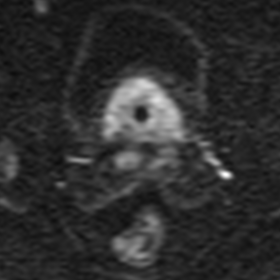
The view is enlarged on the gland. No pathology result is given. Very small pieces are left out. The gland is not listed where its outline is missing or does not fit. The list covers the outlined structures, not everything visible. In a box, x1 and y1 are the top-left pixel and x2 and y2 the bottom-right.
Axial diffusion-weighted MRI of the prostate (b = 1500 s/mm²). The prostate is at box x1=90 y1=66 x2=190 y2=162. This slice has no outlined lesion.